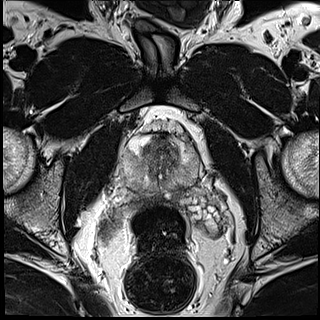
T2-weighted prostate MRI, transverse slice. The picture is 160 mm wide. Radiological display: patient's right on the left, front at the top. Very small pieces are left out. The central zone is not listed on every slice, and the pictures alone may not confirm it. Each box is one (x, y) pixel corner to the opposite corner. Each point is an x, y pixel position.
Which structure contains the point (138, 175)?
The peripheral zone.
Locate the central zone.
Box (147, 179) to (174, 192).
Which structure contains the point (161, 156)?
The transition zone (TZ).
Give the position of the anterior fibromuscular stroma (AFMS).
Box (153, 132) to (168, 140).